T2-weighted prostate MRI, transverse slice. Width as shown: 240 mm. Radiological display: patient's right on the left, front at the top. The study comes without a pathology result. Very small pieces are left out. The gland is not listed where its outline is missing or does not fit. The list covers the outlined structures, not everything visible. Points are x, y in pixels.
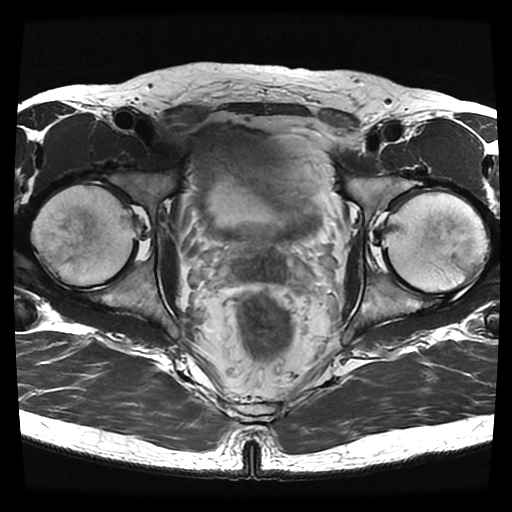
Findings: The lesion is in the prostate region, across the midline, at (268, 269). It measures 30 x 22 mm.